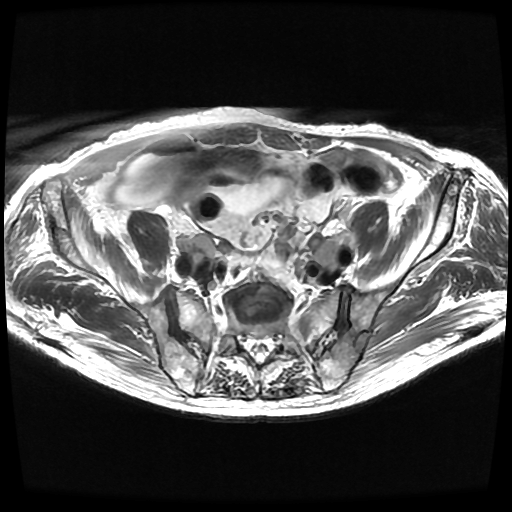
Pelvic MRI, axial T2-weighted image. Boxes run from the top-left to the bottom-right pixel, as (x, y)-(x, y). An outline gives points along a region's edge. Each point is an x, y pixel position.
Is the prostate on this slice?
No. The slice is superior to the prostate base.